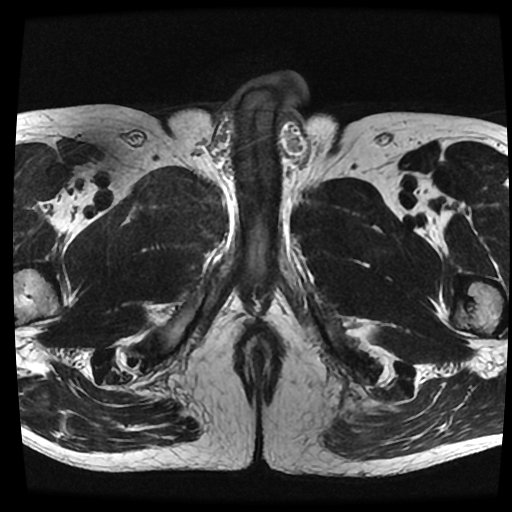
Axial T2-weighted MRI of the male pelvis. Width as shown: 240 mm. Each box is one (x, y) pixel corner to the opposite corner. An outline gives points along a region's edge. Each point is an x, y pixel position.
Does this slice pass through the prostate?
This slice does not pass through the prostate. The slice is inferior to the prostate apex.